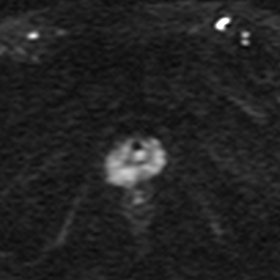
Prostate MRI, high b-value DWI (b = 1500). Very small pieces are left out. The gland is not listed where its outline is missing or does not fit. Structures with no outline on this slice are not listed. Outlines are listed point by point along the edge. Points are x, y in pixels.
Position of the prostate: outline (138, 123) (159, 123) (173, 135) (178, 145) (175, 169) (148, 196) (120, 210) (105, 210) (93, 198) (88, 148) (94, 139). The lesion (right side of the gland): outline (103, 149) (125, 149) (129, 162) (143, 167) (144, 180) (136, 192) (104, 193) (98, 177). It takes up about 25% of the gland's cross-section. Relative to the tissue around it, it is markedly hyperintense.